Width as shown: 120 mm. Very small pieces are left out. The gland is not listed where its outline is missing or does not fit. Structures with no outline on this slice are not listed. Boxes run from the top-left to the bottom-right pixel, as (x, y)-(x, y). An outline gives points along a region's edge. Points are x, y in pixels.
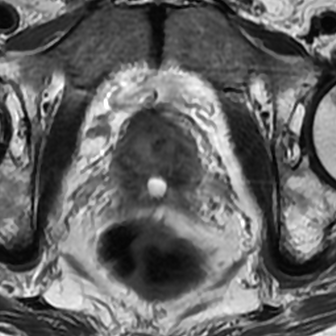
Axial T2-weighted MRI of the prostate. Level: mid-gland. Position of the prostate: box (109, 106)-(207, 209). The periprostatic adipose tissue is at outline (134, 62) (151, 67) (192, 67) (215, 83) (225, 102) (233, 141) (266, 217) (266, 237) (257, 246) (241, 243) (202, 215) (211, 192) (203, 151) (194, 132) (159, 102) (126, 116) (109, 147) (108, 187) (117, 197) (116, 206) (98, 212) (53, 243) (55, 211) (97, 87) (113, 69). It lies anterior to and on both sides of the gland. Fat-to-gland area ratio on this slice: about 2.0. The lesion is in the gland on both sides of the midline, in 2 parts on this slice, at box (116, 149)-(151, 179); box (169, 139)-(199, 187). Relative to the tissue around it, it is mildly hypointense.